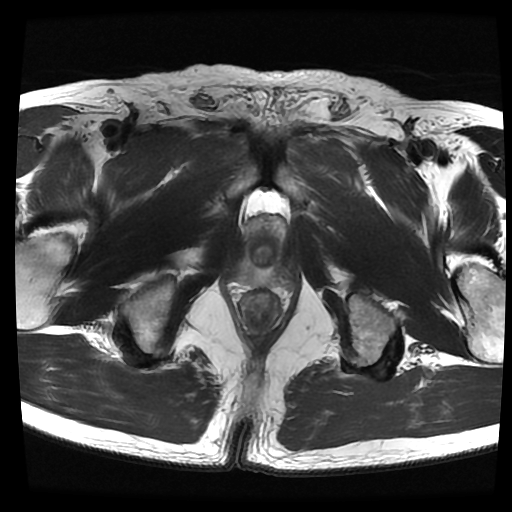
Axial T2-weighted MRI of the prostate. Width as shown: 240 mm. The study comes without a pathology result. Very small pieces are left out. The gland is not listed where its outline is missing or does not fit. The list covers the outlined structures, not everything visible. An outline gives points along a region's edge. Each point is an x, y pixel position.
Findings: Level: apex. Prostate gland: outline 273,214 291,234 289,283 259,291 228,281 225,270 238,230 246,221. The central gland is at outline 265,233 275,234 283,243 280,258 271,268 262,268 250,253 250,243. The periprostatic adipose tissue is at outline 269,186 280,186 289,195 292,200 291,217 282,217 274,211 263,211 240,222 239,215 244,197 252,188. It is outlined anterior to the prostate. No lesion is outlined on this slice. On this slice the prostate is 31 mm wide and 36 mm front to back.